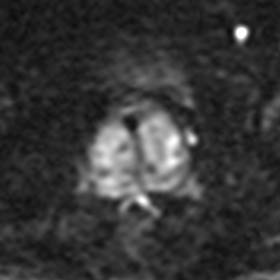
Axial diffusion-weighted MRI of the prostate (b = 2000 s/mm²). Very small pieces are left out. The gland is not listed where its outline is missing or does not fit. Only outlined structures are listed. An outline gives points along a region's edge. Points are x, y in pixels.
Position of the prostate gland: outline (122, 97) (177, 99) (184, 124) (203, 145) (201, 196) (109, 209) (82, 195) (72, 155) (85, 118) (90, 110). This slice has no outlined lesion.